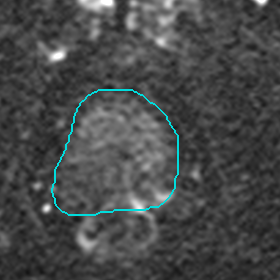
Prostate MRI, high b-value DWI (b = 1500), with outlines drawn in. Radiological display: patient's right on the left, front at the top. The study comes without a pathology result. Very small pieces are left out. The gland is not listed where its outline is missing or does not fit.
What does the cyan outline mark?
The prostate.